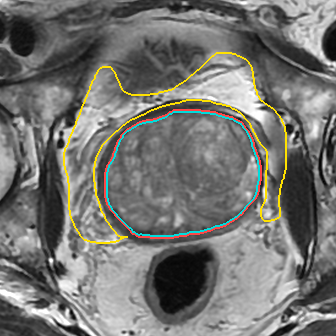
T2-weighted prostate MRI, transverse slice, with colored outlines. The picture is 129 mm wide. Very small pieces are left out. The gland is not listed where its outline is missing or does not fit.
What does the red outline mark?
The prostate gland.
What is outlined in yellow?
The periprostatic adipose tissue.
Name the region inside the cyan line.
The central gland.
On this slice the prostate is 59 mm wide and 48 mm front to back.